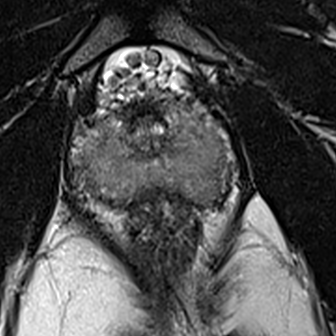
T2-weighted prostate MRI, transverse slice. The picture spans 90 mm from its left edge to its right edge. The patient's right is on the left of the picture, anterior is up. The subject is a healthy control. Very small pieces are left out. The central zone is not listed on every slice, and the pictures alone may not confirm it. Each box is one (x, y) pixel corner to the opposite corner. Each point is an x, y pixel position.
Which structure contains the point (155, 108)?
The anterior fibromuscular stroma (AFMS).
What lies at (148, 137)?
The transition zone (TZ).
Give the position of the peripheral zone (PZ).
Box (80, 103) to (227, 204).